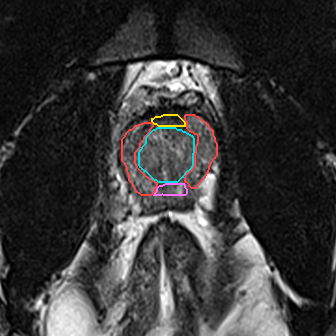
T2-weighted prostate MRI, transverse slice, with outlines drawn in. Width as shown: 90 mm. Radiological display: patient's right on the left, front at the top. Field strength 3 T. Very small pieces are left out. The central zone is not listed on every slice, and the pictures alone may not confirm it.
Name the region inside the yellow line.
The anterior fibromuscular stroma (AFMS).
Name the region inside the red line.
The peripheral zone (PZ).
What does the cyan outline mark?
The transition zone.
On this slice the prostate is 26 mm wide and 22 mm front to back. The transition zone makes up about 40% of the gland's cross-section.